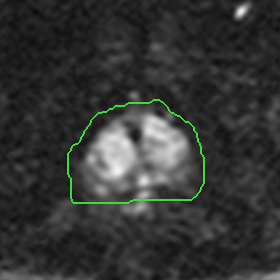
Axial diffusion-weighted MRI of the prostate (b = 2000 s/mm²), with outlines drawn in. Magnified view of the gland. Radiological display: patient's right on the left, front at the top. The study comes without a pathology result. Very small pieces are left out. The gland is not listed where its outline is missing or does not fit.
- Outlined in green: the prostate.